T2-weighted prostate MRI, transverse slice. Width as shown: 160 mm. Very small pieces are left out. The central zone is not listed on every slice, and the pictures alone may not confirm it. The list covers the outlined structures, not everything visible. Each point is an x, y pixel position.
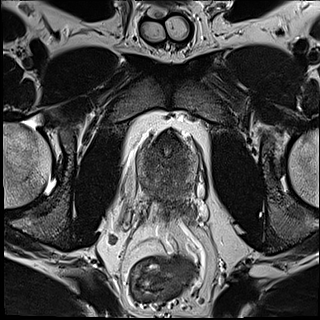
The peripheral zone (PZ) lies on both sides: on the right at (145, 177); on the left at (188, 148). Transition zone (TZ): (167, 160). Position of the central zone: (168, 190). Position of the anterior fibromuscular stroma: (160, 138). On this slice the prostate is 31 mm wide and 32 mm front to back. The transition zone makes up about 45% of the gland's cross-section. The peripheral zone is hyperintense to the transition zone.